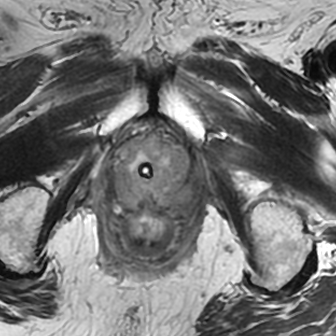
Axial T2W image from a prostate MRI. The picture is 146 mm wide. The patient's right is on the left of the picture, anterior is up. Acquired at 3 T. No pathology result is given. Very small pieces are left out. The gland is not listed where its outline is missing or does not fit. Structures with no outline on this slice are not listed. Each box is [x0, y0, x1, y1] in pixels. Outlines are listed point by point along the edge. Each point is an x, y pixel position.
This slice is at the apex. Position of the prostate gland: box [102, 115, 213, 224]. The lesion lies in the left side of the gland, crossing the midline, in 2 parts on this slice: box [141, 130, 165, 160]; outline 196,152 200,153 205,168 199,205 187,220 171,220 166,214 167,205 175,189 187,178. It is mildly hypointense to the adjacent prostate tissue.